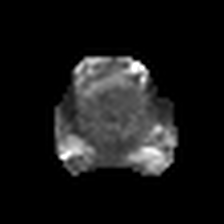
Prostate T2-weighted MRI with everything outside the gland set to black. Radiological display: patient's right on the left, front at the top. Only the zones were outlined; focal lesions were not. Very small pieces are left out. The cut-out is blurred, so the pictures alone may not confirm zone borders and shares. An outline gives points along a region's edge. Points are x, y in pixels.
Picture 1. The peripheral zone (PZ) is at outline (70, 87) (76, 133) (99, 147) (134, 147) (147, 142) (161, 116) (162, 99) (168, 98) (174, 106) (178, 130) (173, 162) (158, 176) (145, 176) (130, 168) (98, 168) (72, 175) (55, 154) (55, 108).
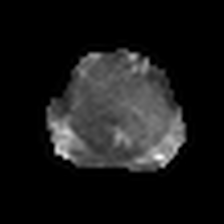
Picture 2. The peripheral zone (PZ) is at outline (53, 98) (61, 98) (63, 101) (64, 121) (85, 142) (95, 147) (114, 147) (119, 151) (126, 151) (131, 147) (152, 146) (169, 124) (175, 104) (182, 109) (182, 120) (186, 124) (186, 141) (168, 164) (153, 172) (133, 172) (126, 168) (76, 167) (55, 153) (47, 129) (47, 107).
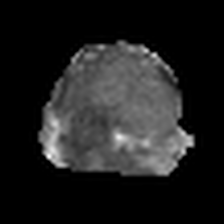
Picture 3. The peripheral zone (PZ) is at outline (48, 102) (58, 103) (59, 120) (79, 143) (94, 143) (99, 147) (150, 147) (170, 119) (177, 116) (178, 124) (194, 137) (194, 145) (187, 149) (177, 167) (166, 176) (124, 176) (118, 172) (76, 172) (56, 167) (43, 154) (38, 137) (42, 128) (43, 107).
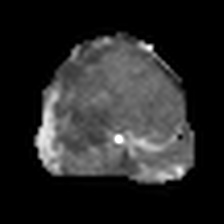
Picture 4. Position of the peripheral zone (PZ): outline (44, 103) (55, 128) (70, 147) (101, 147) (106, 143) (171, 147) (189, 124) (194, 132) (194, 166) (181, 179) (163, 184) (139, 184) (126, 176) (54, 176) (43, 166) (34, 143).
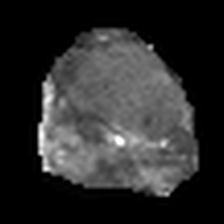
Picture 5. The peripheral zone (PZ) is at outline (40, 124) (58, 143) (81, 147) (98, 159) (138, 159) (197, 140) (198, 170) (168, 196) (147, 196) (129, 188) (85, 188) (43, 170) (38, 150).
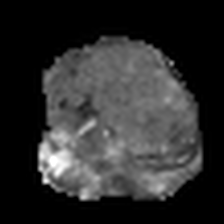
Picture 6. The peripheral zone (PZ) is at outline (44, 131) (82, 159) (102, 168) (176, 167) (201, 144) (202, 170) (164, 200) (127, 196) (81, 200) (56, 192) (43, 182) (38, 148).
About 70% of the outlined gland is central gland.